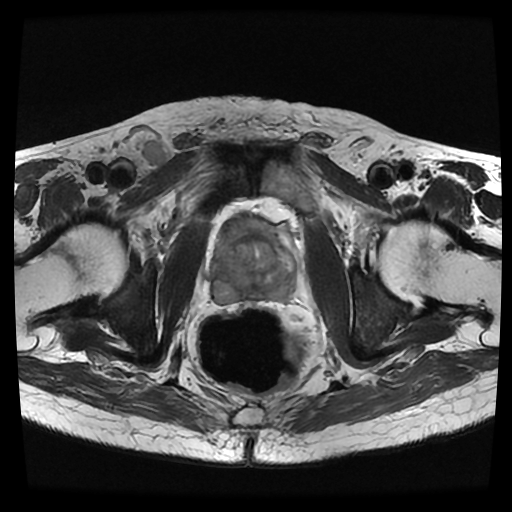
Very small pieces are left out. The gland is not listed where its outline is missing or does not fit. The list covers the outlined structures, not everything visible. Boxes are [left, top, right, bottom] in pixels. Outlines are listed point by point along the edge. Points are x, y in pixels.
Prostate MRI, axial T2-weighted image. Position of the prostate: box [207, 213, 304, 307]. Periprostatic adipose tissue: outline 258,195 276,196 305,221 306,245 304,254 310,272 313,297 319,318 296,310 290,305 290,301 305,293 305,278 295,258 295,238 292,233 285,226 257,222 251,214 243,213 231,218 216,233 214,249 207,263 206,301 199,313 188,323 191,304 196,291 199,258 210,220 218,207 239,198. It is outlined anterior to and on both sides of the prostate. The lesion (gland on both sides of the midline): box [211, 217, 297, 302]. It takes up about 80% of the gland's cross-section.